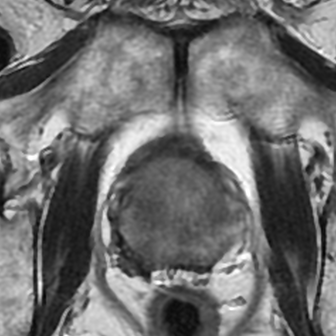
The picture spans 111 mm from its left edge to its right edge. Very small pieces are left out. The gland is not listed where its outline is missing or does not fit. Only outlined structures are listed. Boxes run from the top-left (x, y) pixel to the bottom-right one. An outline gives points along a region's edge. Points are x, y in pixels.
{"study": "Axial T2W image from a prostate MRI", "level": "mid-gland", "prostate gland": "box (114, 144) to (252, 278)", "periprostatic adipose tissue": "outline 165,102 205,102 246,125 256,156 262,224 255,224 242,190 215,157 185,137 158,137 120,167 110,243 101,248 96,241 97,170 107,140 139,108; anterior to and on both sides of the gland; 12 mm thick in the anterior midline", "lesion": "none outlined", "gland size": "45 x 44 mm (transverse x anteroposterior)"}